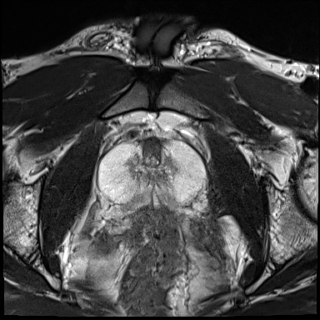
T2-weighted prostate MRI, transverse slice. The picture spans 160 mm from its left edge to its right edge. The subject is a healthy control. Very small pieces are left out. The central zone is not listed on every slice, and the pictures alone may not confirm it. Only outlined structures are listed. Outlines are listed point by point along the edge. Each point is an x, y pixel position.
{"peripheral zone": "right outline (124, 143) (139, 146) (129, 169) (141, 189) (128, 203) (113, 203) (100, 191) (98, 165) (105, 154); left outline (171, 140) (187, 143) (203, 159) (207, 183) (189, 204) (180, 203) (171, 188) (178, 160) (162, 146)", "transition zone (TZ)": "outline (143, 147) (163, 150) (175, 160) (175, 169) (171, 178) (158, 183) (148, 183) (132, 173) (129, 163)", "central zone (CZ)": "outline (147, 188) (163, 190) (171, 197) (176, 198) (182, 207) (159, 208) (145, 205) (139, 208) (128, 208) (126, 206) (126, 203) (136, 198)", "anterior fibromuscular stroma (AFMS)": "outline (144, 138) (163, 138) (163, 148) (156, 149) (146, 147) (138, 143)", "peripheral zone signal": "hyperintense to the transition zone"}